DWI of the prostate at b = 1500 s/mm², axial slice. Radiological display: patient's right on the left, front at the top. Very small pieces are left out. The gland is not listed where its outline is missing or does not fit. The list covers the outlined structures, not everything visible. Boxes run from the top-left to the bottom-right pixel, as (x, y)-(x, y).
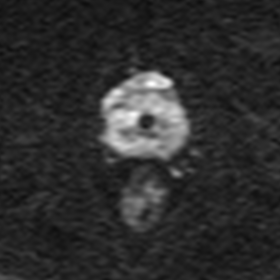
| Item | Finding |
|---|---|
| Prostate gland | box (87, 55)-(203, 179) |
| Lesion | none outlined |